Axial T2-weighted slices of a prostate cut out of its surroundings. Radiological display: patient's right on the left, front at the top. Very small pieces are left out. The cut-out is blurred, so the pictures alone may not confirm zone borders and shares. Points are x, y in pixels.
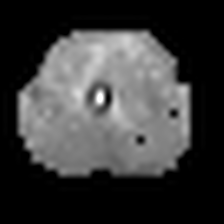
Picture 1. The central gland is at (111, 86).
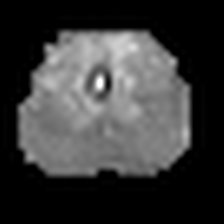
Picture 2. Central gland: (91, 83).
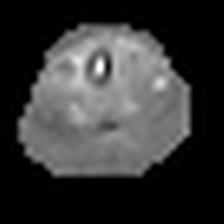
Picture 3. The central gland is at (99, 76).
The central gland accounts for about 65% of the outlined gland volume.